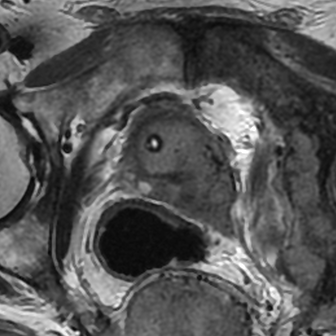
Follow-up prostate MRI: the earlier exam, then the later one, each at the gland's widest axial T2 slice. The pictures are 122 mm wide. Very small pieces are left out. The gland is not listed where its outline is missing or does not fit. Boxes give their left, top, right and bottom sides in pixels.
Position of the prostate gland: box left=122, top=110, right=238, bottom=248.
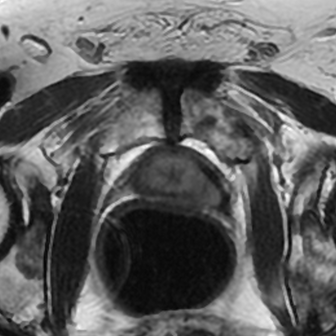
Position of the prostate gland: box left=121, top=144, right=235, bottom=219.
{"gland cross-section": "smaller; 42 x 50 mm, then 41 x 27 mm (transverse x anteroposterior)"}